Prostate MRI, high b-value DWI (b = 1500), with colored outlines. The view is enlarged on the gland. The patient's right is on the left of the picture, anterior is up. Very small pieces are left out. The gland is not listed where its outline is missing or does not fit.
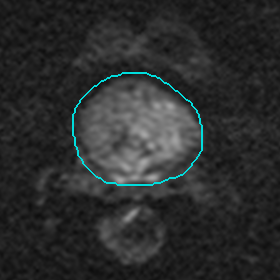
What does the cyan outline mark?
The prostate.